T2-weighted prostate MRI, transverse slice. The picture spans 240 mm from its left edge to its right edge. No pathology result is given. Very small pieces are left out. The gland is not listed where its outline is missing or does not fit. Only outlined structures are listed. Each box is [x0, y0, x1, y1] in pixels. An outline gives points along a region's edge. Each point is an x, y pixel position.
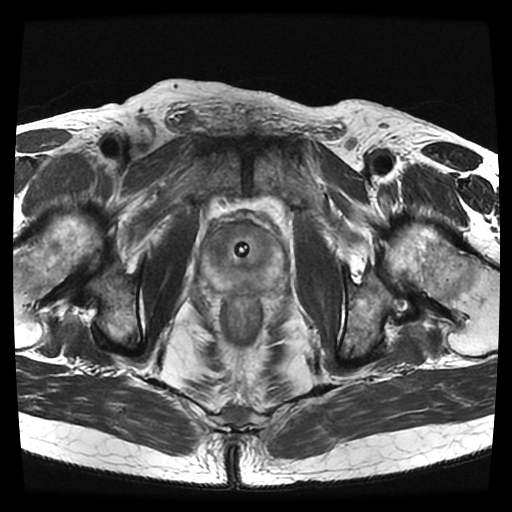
Prostate: box [196, 213, 287, 296]. Position of the periprostatic fat: outline 263,191 283,194 291,200 296,211 294,277 289,276 286,251 276,229 258,216 243,213 219,218 210,227 198,250 191,283 181,291 186,276 187,257 195,231 199,205 214,195 245,199. It is outlined anterior to and on both sides of the prostate. The lesion (right side of the gland): box [209, 227, 238, 264]. Size on this slice: 20 x 12 mm. It is mildly hypointense to the adjacent prostate tissue. The gland measures 43 mm transverse by 39 mm anteroposterior on this slice.